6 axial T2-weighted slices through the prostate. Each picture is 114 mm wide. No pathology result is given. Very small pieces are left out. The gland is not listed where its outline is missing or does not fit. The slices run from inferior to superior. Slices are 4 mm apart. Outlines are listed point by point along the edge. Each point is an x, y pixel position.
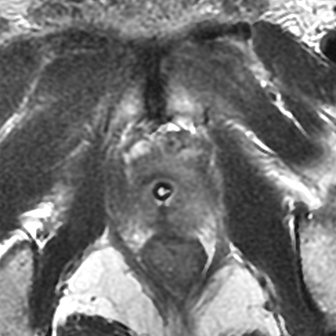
Picture 1, apex. The prostate gland is at outline 146,155 200,164 208,194 196,228 158,235 130,219 125,179 132,162.
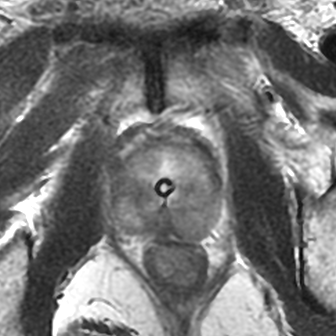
Picture 2, apex. The prostate gland is at outline 147,125 182,129 214,152 223,208 208,240 133,237 114,224 114,146. The lesion lies in the left posterior peripheral zone: outline 182,206 204,214 206,228 202,233 186,234 174,229 166,212.
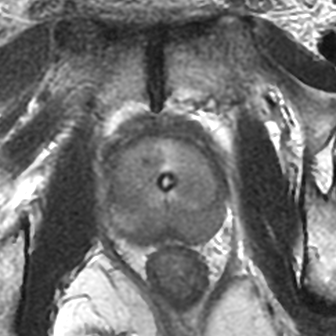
Picture 3, mid-gland. Prostate gland: outline 154,114 195,117 226,152 237,219 208,249 136,252 109,235 93,208 89,181 103,145 130,118. The lesion (left posterior peripheral zone, crossing the midline): outline 214,201 227,204 227,218 221,230 201,244 182,244 167,237 157,245 141,245 134,239 135,228 144,221 195,212.
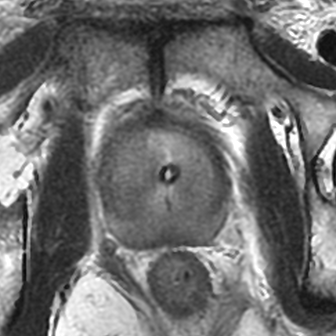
Picture 4, mid-gland. Prostate gland: outline 145,102 170,103 201,118 236,155 243,212 223,249 135,261 108,235 96,190 97,155 111,123. The lesion is in the posterior peripheral zone on both sides of the midline, at outline 224,199 232,201 231,214 218,238 212,242 199,245 166,245 139,252 130,249 124,241 126,231 141,220 188,220 200,217 216,208.
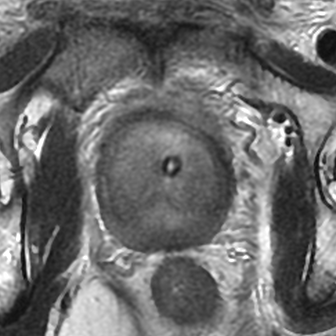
Picture 5. Position of the prostate gland: outline 175,99 218,114 242,176 228,236 198,257 130,249 110,231 97,200 97,154 107,124 134,107. The lesion (left posterior gland): outline 211,217 220,218 220,228 206,246 199,249 178,249 174,246 174,233 177,230 192,227.
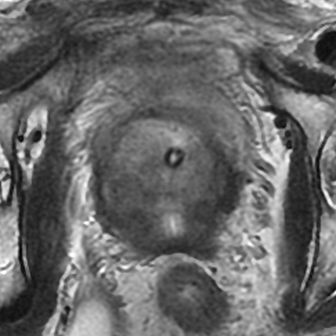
Picture 6. The prostate gland is at outline 148,96 207,108 229,122 237,140 243,200 216,251 196,263 126,250 94,204 94,135 109,114.
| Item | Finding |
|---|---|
| Gland | 51 x 56 mm (transverse x anteroposterior) at its widest |
| Lesion | left posterior peripheral zone, crossing the midline; pictures 2 to 5, about 3.3 mL |
| Periprostatic adipose tissue | about 21 mL outlined, 0.5 times the gland's volume |